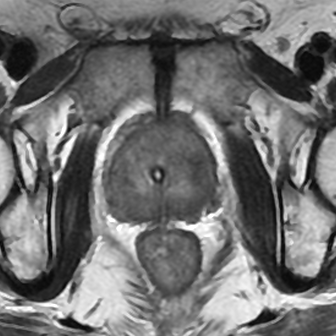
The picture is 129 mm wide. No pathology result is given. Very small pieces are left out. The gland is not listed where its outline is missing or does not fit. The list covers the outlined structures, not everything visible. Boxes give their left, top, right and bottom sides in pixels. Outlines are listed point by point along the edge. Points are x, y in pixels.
Axial T2-weighted MRI of the prostate. This slice is at the mid-gland. The prostate gland is at box left=103, top=110, right=229, bottom=234. Periprostatic adipose tissue: outline (138, 94) (156, 98) (175, 95) (187, 96) (205, 107) (216, 117) (225, 130) (234, 155) (236, 187) (241, 200) (241, 217) (238, 222) (230, 221) (229, 202) (227, 199) (229, 185) (224, 161) (217, 150) (209, 144) (197, 124) (185, 112) (156, 106) (136, 113) (124, 121) (114, 132) (101, 180) (101, 222) (105, 227) (105, 234) (94, 239) (87, 238) (84, 230) (85, 201) (99, 133) (112, 111) (122, 101). It is outlined anterior to and on both sides of the prostate. In the midline the fat in front of the gland is 4 mm thick. The lesion (posterior gland on both sides of the midline, in 2 parts on this slice): box left=106, top=189, right=163, bottom=227; box left=165, top=157, right=221, bottom=228. It takes up about 30% of the gland's cross-section. Relative to the tissue around it, it is mildly hypointense.